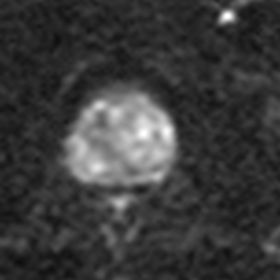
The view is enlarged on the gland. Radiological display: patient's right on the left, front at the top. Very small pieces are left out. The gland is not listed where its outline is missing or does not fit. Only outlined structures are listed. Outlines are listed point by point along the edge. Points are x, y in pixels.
Axial diffusion-weighted MRI of the prostate (b = 2000 s/mm²). The prostate is at outline 120,82 157,91 187,133 187,159 166,187 84,187 60,170 68,114 83,99. This slice has no outlined lesion.